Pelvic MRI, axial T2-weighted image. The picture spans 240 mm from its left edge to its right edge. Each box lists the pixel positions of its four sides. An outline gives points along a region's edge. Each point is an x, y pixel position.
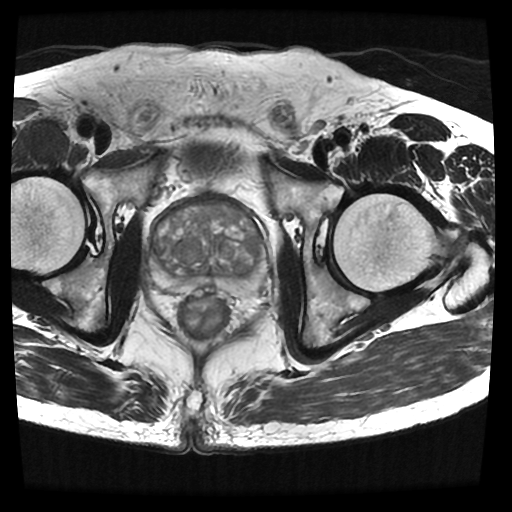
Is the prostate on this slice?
Yes.
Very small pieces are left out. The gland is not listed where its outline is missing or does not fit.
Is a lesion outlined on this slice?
Yes, one.
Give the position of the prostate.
Box left=147, top=195, right=273, bottom=297.
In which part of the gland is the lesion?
In the left anterior central gland.
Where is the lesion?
Box left=208, top=204, right=246, bottom=226.
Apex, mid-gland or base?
Mid-gland.
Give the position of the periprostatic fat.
Outline (201, 180) (220, 181) (230, 189) (244, 192) (260, 202) (270, 213) (277, 217) (284, 241) (278, 269) (272, 257) (271, 236) (258, 213) (246, 202) (216, 192) (202, 192) (179, 199) (155, 215) (152, 220) (152, 232) (147, 245) (143, 247) (144, 218) (154, 200) (175, 189) (195, 184).
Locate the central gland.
Box left=156, top=200, right=262, bottom=278.